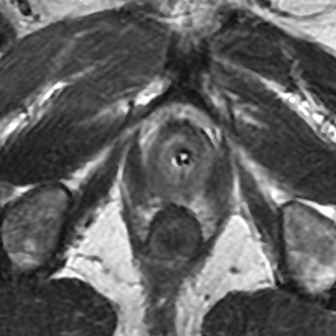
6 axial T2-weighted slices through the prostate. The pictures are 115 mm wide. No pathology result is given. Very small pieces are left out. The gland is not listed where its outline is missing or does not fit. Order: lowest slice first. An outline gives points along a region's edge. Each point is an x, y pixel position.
Picture 1, apex. Prostate: outline (171, 124) (192, 124) (212, 151) (212, 177) (191, 201) (164, 197) (143, 172) (141, 152) (151, 136).
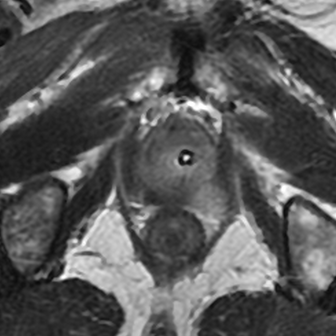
Picture 2, apex. Prostate: outline (172, 116) (192, 117) (220, 140) (230, 173) (223, 213) (147, 206) (128, 194) (125, 169) (137, 138).
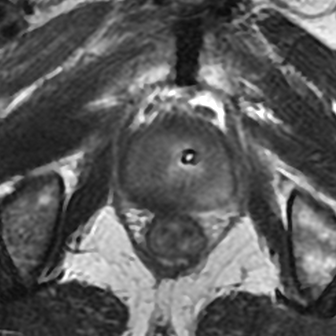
Picture 3, mid-gland. The prostate is at outline (178, 114) (206, 115) (229, 137) (241, 172) (234, 202) (205, 213) (176, 213) (139, 202) (119, 187) (124, 149) (151, 119).
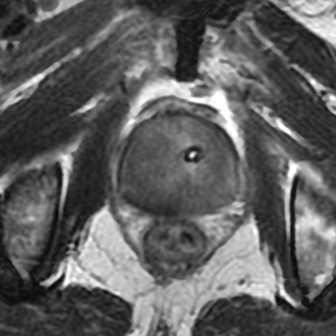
Picture 4, mid-gland. The prostate is at outline (180, 107) (210, 116) (231, 134) (244, 195) (212, 215) (145, 217) (123, 194) (122, 158) (136, 125).
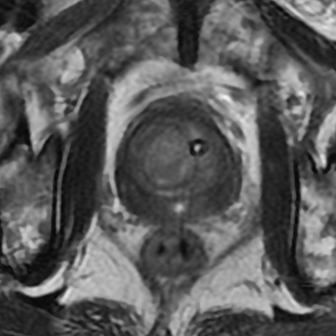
Picture 5. Central gland: outline (159, 112) (191, 118) (222, 137) (228, 169) (219, 181) (164, 200) (124, 176) (125, 135). The lesion is in the left posterior gland, at outline (209, 188) (227, 188) (230, 210) (210, 220) (186, 218) (193, 210) (191, 195).
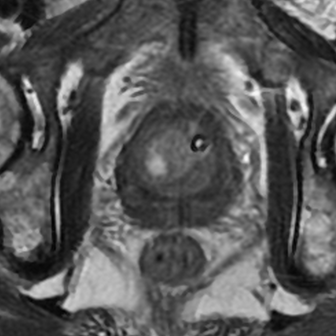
Picture 6. Central gland: outline (171, 114) (216, 132) (223, 175) (183, 199) (158, 200) (126, 177) (123, 163) (151, 121). The lesion lies in the left posterior gland: outline (203, 188) (230, 188) (234, 196) (221, 219) (188, 226) (183, 201).
Largest cross-section: about 45 x 45 mm (transverse x anteroposterior). The lesion: left posterior gland, outlined on pictures 5 to 6, largest on picture 6 (19 x 12 mm), about 1.1 mL; mildly hypointense to the adjacent tissue on picture 6. The outlined periprostatic adipose tissue has a volume of about 19 mL, 0.7 times that of the gland.